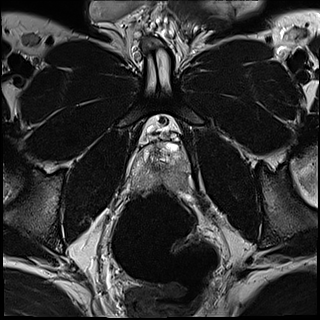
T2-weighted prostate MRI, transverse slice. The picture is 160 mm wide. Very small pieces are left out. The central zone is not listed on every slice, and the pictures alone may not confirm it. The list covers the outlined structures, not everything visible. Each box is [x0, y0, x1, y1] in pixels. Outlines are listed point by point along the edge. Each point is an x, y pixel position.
{"peripheral zone (PZ)": "right box [132, 146, 158, 188]; left outline 171,144 175,144 180,148 181,153 187,163 188,182 181,191 172,189 162,178 163,174 173,169 176,164 176,154", "transition zone": "box [150, 148, 175, 173]", "anterior fibromuscular stroma (AFMS)": "box [155, 142, 168, 148]", "gland size": "28 x 25 mm (transverse x anteroposterior)", "transition zone share": "about 25% of the gland's area"}